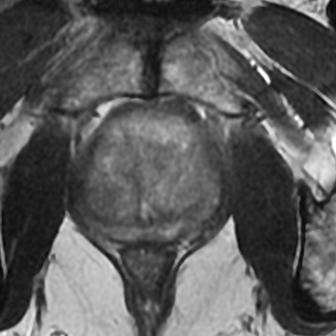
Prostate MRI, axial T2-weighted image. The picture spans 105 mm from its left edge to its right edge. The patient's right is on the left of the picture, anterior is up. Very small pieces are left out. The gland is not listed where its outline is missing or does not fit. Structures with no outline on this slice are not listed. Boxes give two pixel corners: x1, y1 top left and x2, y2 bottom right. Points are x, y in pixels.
- Position of the prostate gland: box x1=68 y1=97 x2=238 y2=249.
- Central gland: (145, 170).
- Periprostatic fat: (88, 126). It is outlined to the right of the prostate.
- The lesion lies in the right posterior central gland: (134, 214). Size on this slice: 18 x 7 mm.
- The gland measures 53 mm transverse by 47 mm anteroposterior on this slice.